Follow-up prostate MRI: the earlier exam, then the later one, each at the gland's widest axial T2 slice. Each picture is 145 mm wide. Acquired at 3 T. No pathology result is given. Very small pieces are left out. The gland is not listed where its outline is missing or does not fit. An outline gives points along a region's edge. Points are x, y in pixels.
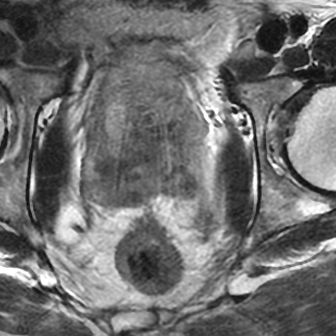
Prostate gland: outline (153, 62) (168, 63) (182, 73) (213, 127) (212, 191) (200, 204) (163, 204) (116, 218) (95, 217) (83, 207) (77, 190) (80, 153) (92, 117) (113, 76).
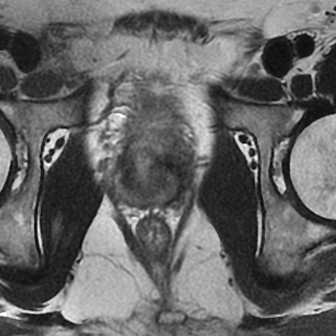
Position of the prostate gland: outline (149, 97) (178, 106) (204, 147) (194, 199) (173, 215) (122, 209) (107, 192) (132, 111).
Findings: The gland's cross-section has decreased from 60 x 68 mm to 41 x 50 mm (transverse x anteroposterior).